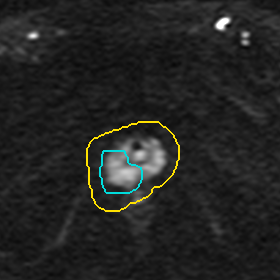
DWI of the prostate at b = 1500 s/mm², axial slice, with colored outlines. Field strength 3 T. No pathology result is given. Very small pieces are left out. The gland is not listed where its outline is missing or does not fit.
Outlines: Outlined in yellow: the prostate gland. The cyan line outlines a lesion in the right side of the gland.
The lesion is markedly hyperintense to the adjacent prostate tissue.